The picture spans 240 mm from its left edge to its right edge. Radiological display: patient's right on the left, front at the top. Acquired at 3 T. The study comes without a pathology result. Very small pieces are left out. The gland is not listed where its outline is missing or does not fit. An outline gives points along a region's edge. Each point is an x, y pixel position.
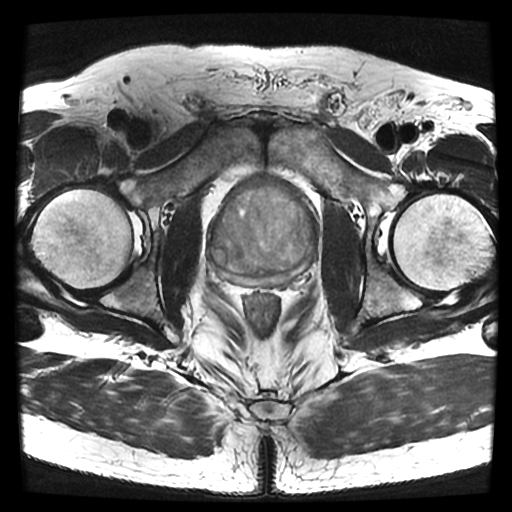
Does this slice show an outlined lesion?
Yes, one.
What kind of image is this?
Axial T2-weighted MRI of the prostate.
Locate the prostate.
Outline (256, 172) (274, 172) (291, 182) (321, 219) (313, 265) (270, 290) (233, 286) (217, 277) (202, 257) (202, 236) (218, 202) (237, 182).
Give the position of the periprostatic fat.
Outline (249, 163) (283, 163) (306, 173) (321, 194) (325, 218) (319, 218) (317, 212) (290, 182) (273, 173) (257, 173) (242, 179) (225, 194) (202, 228) (201, 201) (209, 185) (221, 175).
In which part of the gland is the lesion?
In the right posterior central gland.
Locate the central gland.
Outline (254, 187) (278, 188) (301, 204) (312, 234) (296, 266) (264, 277) (241, 277) (217, 266) (211, 239) (215, 221) (230, 197).
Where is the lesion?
Outline (231, 239) (237, 239) (244, 248) (241, 262) (231, 258).